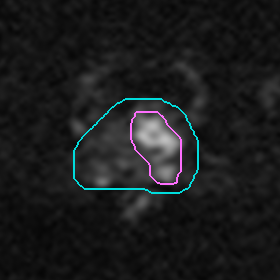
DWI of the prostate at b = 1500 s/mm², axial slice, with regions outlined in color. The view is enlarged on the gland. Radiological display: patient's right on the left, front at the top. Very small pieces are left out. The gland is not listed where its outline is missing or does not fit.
{"cyan": "prostate gland", "magenta": "a lesion in the left side of the gland"}